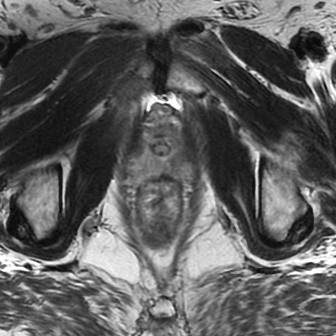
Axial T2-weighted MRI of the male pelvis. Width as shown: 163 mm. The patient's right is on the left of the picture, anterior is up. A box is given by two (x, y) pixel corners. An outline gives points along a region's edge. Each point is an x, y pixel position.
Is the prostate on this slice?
Yes.
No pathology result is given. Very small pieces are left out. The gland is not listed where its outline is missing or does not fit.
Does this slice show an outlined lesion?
No.
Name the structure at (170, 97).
The periprostatic fat.
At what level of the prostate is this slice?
Apex.
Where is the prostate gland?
Box (117, 102)-(199, 187).